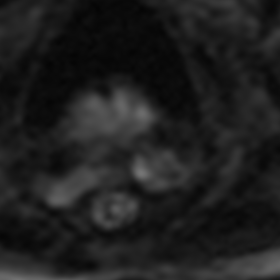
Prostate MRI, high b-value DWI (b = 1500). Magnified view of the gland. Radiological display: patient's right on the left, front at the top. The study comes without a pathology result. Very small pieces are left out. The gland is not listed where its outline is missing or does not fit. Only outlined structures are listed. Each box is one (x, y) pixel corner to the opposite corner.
- The lesion is in the prostate region, mostly right of the midline, at box (53, 69) to (158, 146).